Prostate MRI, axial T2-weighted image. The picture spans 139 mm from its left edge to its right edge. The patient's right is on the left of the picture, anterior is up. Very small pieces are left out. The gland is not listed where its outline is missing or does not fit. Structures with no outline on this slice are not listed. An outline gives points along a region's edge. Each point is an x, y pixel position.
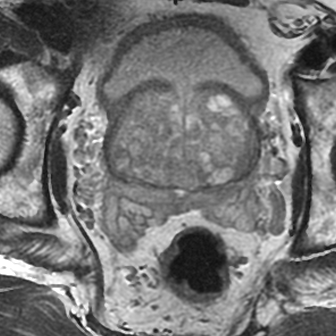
The slice passes through the prostate at the base. Prostate gland: outline 152,79 180,88 222,80 252,102 270,135 269,157 255,190 187,212 133,207 108,197 99,172 103,124 122,100. Position of the central gland: outline 152,84 168,84 182,94 203,85 222,85 235,94 262,135 257,169 203,191 134,184 120,176 108,158 107,131 128,103. This slice has no outlined lesion. The central gland makes up about 70% of the gland's cross-section.